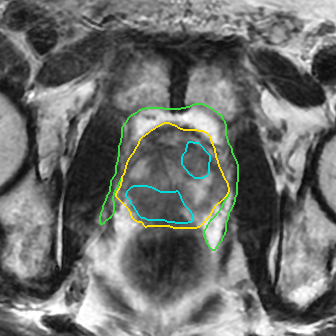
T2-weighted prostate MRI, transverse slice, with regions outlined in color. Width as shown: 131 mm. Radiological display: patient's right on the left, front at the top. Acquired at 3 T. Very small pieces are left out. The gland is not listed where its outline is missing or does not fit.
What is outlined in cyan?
A lesion in the gland on both sides of the midline, in 2 parts on this slice.
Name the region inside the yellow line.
The prostate gland.
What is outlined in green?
The periprostatic fat.